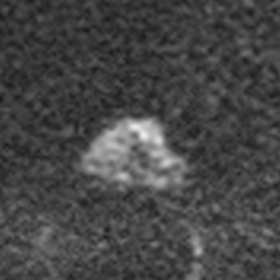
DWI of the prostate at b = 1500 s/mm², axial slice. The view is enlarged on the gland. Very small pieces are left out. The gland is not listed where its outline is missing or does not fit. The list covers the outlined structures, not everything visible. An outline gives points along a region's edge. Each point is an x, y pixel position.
Findings: Position of the prostate: outline 121,105 160,105 199,141 212,174 198,198 182,207 147,210 99,194 72,177 72,161 92,124 107,109. The lesion is in the left side of the gland, at outline 153,137 166,137 172,146 193,154 196,183 190,190 156,194 139,186 139,151. It occupies about 25% of the gland on this slice.